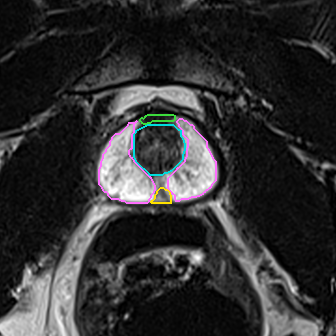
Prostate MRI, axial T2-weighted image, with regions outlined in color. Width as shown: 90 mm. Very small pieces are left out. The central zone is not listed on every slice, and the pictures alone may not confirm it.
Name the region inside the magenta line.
The peripheral zone.
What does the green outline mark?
The anterior fibromuscular stroma.
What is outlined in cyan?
The transition zone (TZ).
The peripheral zone has higher T2 signal than the transition zone.